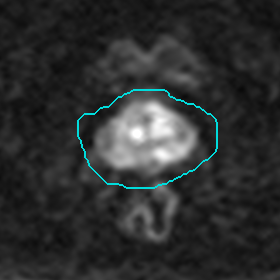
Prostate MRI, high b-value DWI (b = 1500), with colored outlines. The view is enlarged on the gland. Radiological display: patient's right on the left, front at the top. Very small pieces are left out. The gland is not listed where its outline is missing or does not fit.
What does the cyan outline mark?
The prostate.